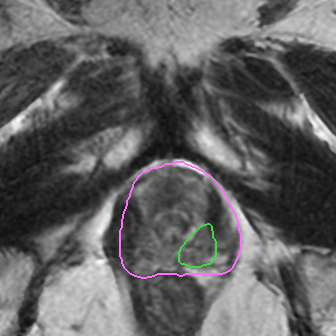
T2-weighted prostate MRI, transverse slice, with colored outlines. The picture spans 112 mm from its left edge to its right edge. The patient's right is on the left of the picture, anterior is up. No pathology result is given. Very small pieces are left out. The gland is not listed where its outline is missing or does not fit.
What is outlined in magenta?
The prostate.
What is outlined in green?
A lesion in the left posterior gland.
The slice passes through the prostate at the apex.